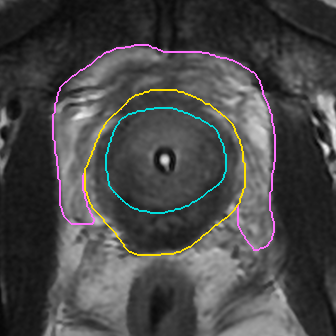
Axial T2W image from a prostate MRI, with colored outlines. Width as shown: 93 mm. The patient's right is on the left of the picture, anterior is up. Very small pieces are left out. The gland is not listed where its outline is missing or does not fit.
Cyan: the central gland. The magenta line outlines the periprostatic adipose tissue. The yellow line outlines the prostate gland.
This slice is at the base. The central gland makes up about 55% of the gland's cross-section.